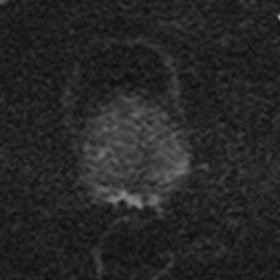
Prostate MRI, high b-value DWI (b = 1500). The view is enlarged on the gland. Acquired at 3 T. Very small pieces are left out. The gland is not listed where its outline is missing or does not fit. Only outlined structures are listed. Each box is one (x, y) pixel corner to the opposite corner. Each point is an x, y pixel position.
{"prostate": "box (78, 85) to (192, 215)", "lesion": "right posterior gland, crossing the midline; (118, 190); hyperintense to the adjacent tissue"}